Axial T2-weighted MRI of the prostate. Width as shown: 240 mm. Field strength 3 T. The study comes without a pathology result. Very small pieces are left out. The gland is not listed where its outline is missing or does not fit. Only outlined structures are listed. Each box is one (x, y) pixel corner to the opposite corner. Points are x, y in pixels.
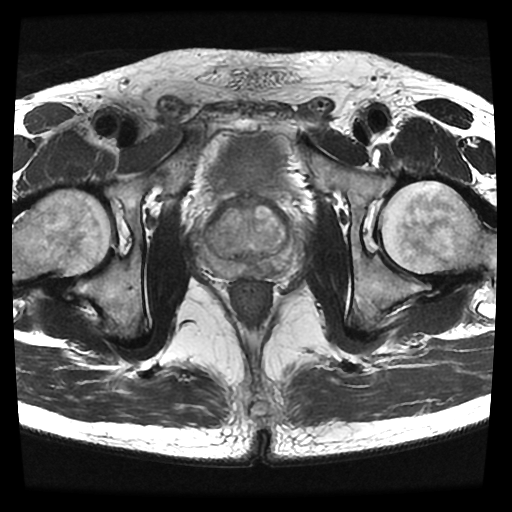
Findings: The prostate is at box (195, 193) to (297, 280). The central gland is at (244, 228). No lesion is outlined on this slice. The gland measures 48 mm transverse by 41 mm anteroposterior on this slice. The central gland makes up about 60% of the gland's cross-section.